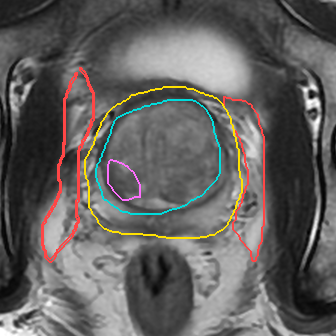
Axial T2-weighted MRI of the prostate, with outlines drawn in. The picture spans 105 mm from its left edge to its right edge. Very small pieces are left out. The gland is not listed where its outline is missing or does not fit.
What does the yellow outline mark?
The prostate.
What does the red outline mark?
The periprostatic adipose tissue.
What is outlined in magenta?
A lesion in the right posterior central gland.
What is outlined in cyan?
The central gland.